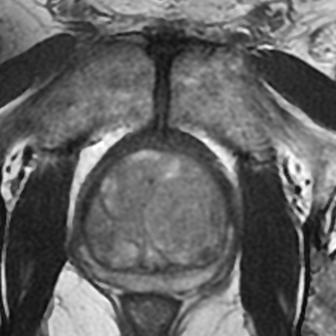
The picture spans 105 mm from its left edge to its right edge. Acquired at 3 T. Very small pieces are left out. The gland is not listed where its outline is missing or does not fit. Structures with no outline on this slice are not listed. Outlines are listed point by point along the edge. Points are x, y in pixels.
{"study": "Axial T2W image from a prostate MRI", "prostate gland": "outline (146, 121) (174, 121) (199, 138) (226, 168) (242, 201) (237, 256) (193, 297) (104, 289) (68, 234) (67, 205) (80, 172) (105, 145)", "central gland": "outline (131, 148) (179, 151) (215, 172) (234, 216) (228, 248) (211, 267) (137, 276) (97, 264) (71, 226) (71, 207) (88, 173)", "periprostatic fat": "outline (134, 113) (176, 113) (215, 131) (238, 154) (248, 200) (235, 194) (229, 184) (226, 169) (215, 153) (198, 138) (173, 122) (147, 122) (140, 129) (106, 145) (100, 151) (98, 161) (93, 167) (84, 169) (80, 173) (70, 191) (69, 174) (77, 160) (78, 151) (95, 137) (102, 123) (127, 119); anterior to and on both sides of the gland; 0.1 times the gland's area", "lesion": "right central gland; outline (111, 170) (113, 173) (110, 182) (89, 216) (87, 230) (83, 230) (77, 221) (77, 206) (81, 197) (92, 179); 21 x 6 mm; markedly hypointense to the adjacent tissue", "central gland share": "about 70% of the gland's area"}